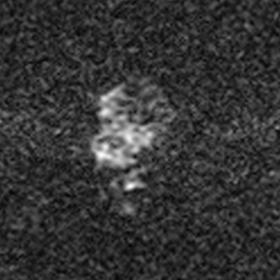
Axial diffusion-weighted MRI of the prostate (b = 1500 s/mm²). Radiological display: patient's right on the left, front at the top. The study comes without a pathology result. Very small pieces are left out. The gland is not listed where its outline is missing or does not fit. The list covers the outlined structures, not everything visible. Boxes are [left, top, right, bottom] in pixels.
- Position of the prostate gland: box [82, 71, 177, 177].
- The lesion is in the right side of the gland, crossing the midline, at box [89, 82, 159, 170]. It takes up about 50% of the gland's cross-section. Relative to the tissue around it, it is markedly hyperintense.